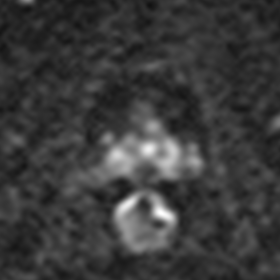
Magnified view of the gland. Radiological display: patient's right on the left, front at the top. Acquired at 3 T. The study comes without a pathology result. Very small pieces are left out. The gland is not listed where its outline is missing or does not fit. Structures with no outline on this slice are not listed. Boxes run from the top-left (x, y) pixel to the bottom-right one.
{"study": "DWI of the prostate at b = 1500 s/mm², axial slice", "prostate gland": "box (87, 104) to (207, 188)", "lesion": "none outlined"}